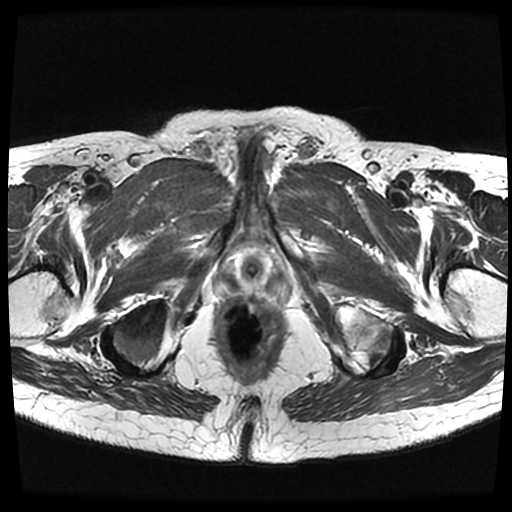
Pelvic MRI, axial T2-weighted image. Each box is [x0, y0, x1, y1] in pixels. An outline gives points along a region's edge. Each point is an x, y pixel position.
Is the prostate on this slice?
No. The slice lies below the apex of the gland.